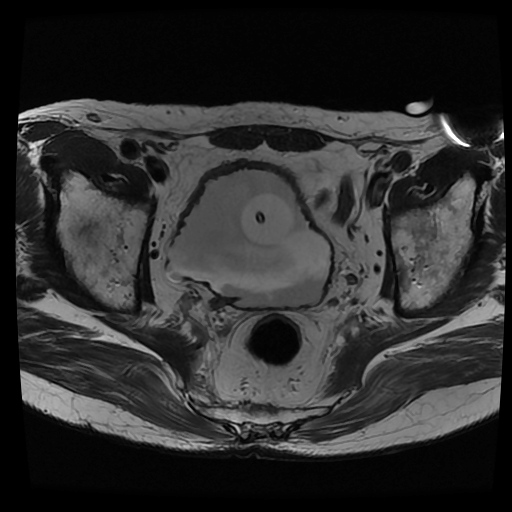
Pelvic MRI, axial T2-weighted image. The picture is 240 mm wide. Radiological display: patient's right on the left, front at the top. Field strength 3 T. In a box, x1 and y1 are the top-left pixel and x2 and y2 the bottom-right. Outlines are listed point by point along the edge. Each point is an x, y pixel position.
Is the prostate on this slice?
No. The slice lies above the base of the gland.